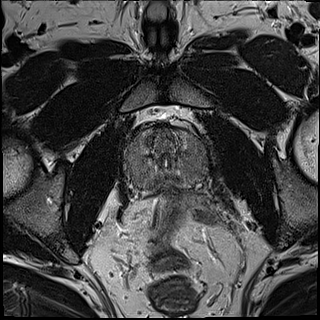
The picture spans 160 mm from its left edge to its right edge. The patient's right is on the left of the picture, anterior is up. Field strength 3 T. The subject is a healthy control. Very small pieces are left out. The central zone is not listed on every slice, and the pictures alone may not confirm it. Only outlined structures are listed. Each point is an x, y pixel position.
Axial T2W image from a prostate MRI. Peripheral zone: (142, 172). Position of the transition zone: (165, 148). Anterior fibromuscular stroma: (171, 127). The gland measures 42 mm transverse by 34 mm anteroposterior on this slice.